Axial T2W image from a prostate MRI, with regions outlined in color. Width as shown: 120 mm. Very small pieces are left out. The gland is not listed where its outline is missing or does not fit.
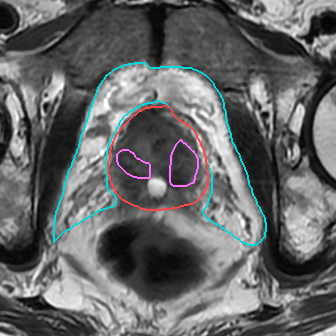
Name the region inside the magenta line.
A lesion in the gland on both sides of the midline, in 2 parts on this slice.
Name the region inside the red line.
The prostate.
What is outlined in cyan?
The periprostatic fat.
This slice is at the mid-gland. Relative to the tissue around it, the lesion is mildly hypointense. On this slice the prostate is 35 mm wide and 37 mm front to back.